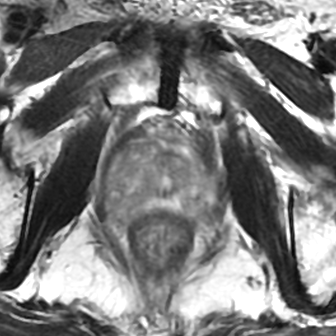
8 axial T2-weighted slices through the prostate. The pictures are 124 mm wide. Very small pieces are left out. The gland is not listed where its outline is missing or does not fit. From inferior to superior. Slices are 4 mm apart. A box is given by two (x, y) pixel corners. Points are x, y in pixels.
Picture 1, apex. Position of the prostate gland: box (100, 114)-(228, 230).
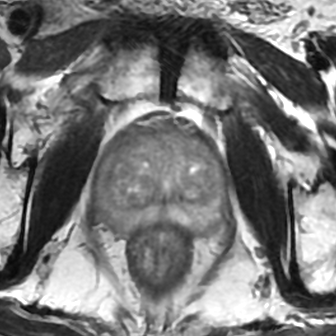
Picture 2, apex. Prostate gland: box (90, 109)-(227, 241).
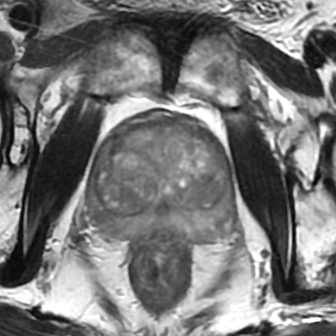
Picture 3, mid-gland. The prostate gland is at box (95, 113)-(233, 244). Lesion 1 is in the left posterior central gland, at (204, 189).
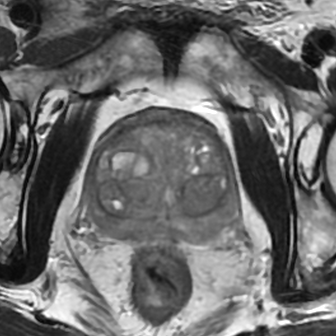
Picture 4, mid-gland. The prostate gland is at box (81, 105)-(241, 246). Lesion 1 is in the left posterior central gland, at (199, 190).
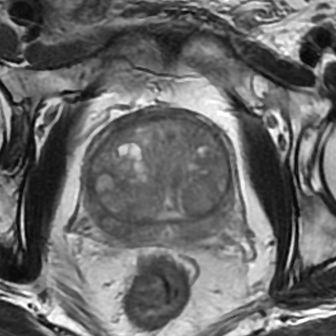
Picture 5, mid-gland. The prostate gland is at box (79, 104)-(238, 249). Lesion 1 lies in the left posterior central gland: (202, 191).
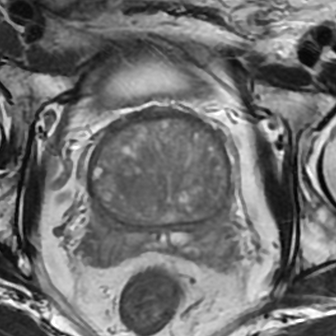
Picture 6, mid-gland. Prostate gland: box (86, 110)-(231, 234). Lesion 2 (right posterior gland, crossing the midline): (147, 189).
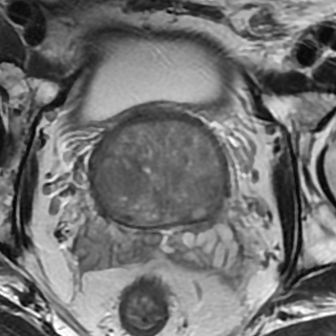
Picture 7, base. Prostate gland: box (90, 106)-(226, 231). Lesion 2 is in the right side of the gland, at (123, 177).
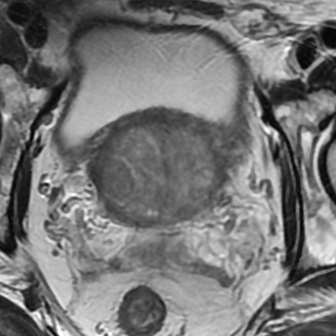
Picture 8, base. Prostate gland: box (92, 113)-(232, 229). Lesion 2 is in the right side of the gland, at (116, 177).
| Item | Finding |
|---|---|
| Gland | 59 x 53 x 32 mm (transverse x anteroposterior x craniocaudal), about 65 mL |
| Lesion 1 | left posterior central gland, mid-gland; pictures 3 to 5, about 1.8 mL; mildly hypointense to the adjacent tissue on picture 4 |
| Lesion 2 | right side of the gland, mid-gland to base; pictures 6 to 8, about 2.5 mL |